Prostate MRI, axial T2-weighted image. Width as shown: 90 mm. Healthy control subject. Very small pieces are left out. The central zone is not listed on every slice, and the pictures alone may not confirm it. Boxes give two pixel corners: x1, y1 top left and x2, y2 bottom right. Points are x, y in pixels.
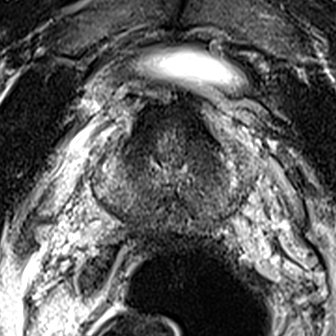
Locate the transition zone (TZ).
Box x1=137 y1=138 x2=228 y2=194.
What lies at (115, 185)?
The peripheral zone.
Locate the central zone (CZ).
Box x1=139 y1=198 x2=215 y2=237.